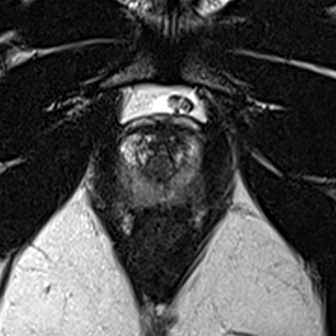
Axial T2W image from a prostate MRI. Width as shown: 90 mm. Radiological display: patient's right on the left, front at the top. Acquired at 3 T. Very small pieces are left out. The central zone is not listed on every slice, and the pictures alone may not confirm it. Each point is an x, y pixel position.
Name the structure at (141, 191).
The peripheral zone.
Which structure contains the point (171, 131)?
The anterior fibromuscular stroma.
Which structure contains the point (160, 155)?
The transition zone (TZ).